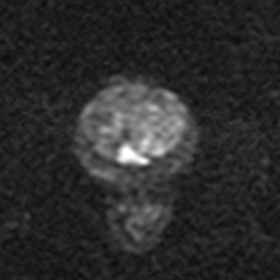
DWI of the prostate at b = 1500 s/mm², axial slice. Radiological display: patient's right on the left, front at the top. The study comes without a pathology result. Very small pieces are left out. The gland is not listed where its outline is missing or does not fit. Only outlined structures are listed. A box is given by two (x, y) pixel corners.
{"prostate gland": "box (71, 79)-(204, 194)", "lesion": "anterior gland on both sides of the midline; box (81, 89)-(191, 137); about 35% of the gland's cross-section; hyperintense to the adjacent tissue"}